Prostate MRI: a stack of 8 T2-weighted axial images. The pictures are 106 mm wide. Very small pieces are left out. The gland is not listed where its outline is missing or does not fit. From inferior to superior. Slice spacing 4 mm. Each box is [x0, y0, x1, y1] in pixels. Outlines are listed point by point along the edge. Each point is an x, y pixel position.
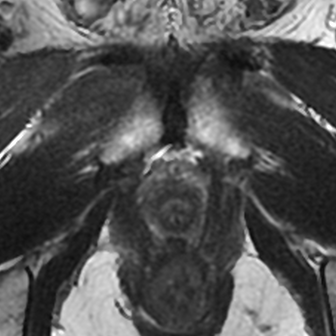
Picture 1, apex. Prostate gland: box [140, 163, 209, 243].
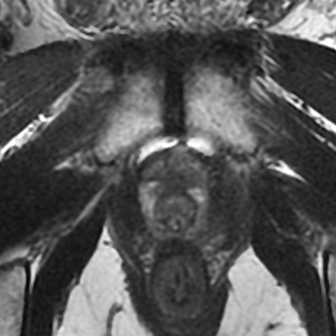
Picture 2, apex. Prostate gland: box [136, 150, 209, 240].
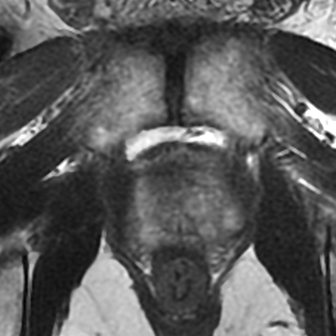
Picture 3, mid-gland. The lesion lies in the right anterior gland: box [139, 145, 194, 184].
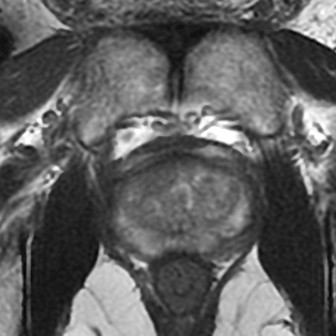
Picture 4, mid-gland. Position of the central gland: box [121, 163, 237, 233]. The lesion is in the right anterior gland, crossing the midline, at outline 167,150 199,151 203,155 203,162 165,163 133,181 121,180 121,171 126,166 151,154.
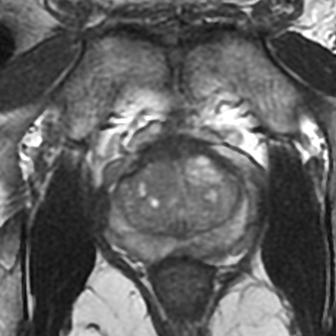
Picture 5, mid-gland. The central gland is at box [118, 132, 249, 242].
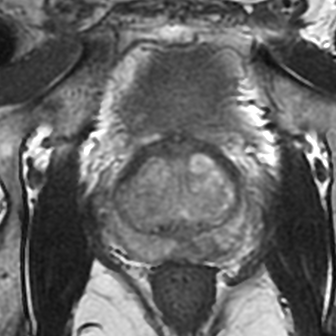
Picture 6, mid-gland. Central gland: box [117, 139, 240, 237].
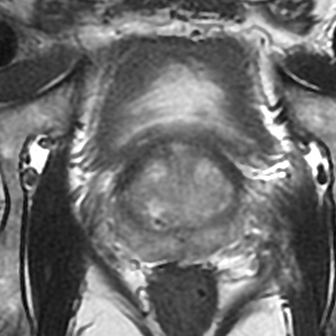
Picture 7, base. The central gland is at box [115, 136, 240, 236].
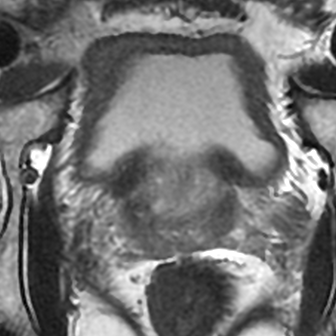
Picture 8, base. Position of the prostate gland: box [142, 148, 225, 253].
- The gland measures 48 x 41 x 32 mm (transverse x anteroposterior x craniocaudal), with an outlined volume of about 35 mL.
- The lesion is in the right anterior gland, mid-gland, on pictures 3 to 4, largest on picture 3 (18 x 12 mm), about 1.1 mL; mildly hypointense to the adjacent tissue on picture 3.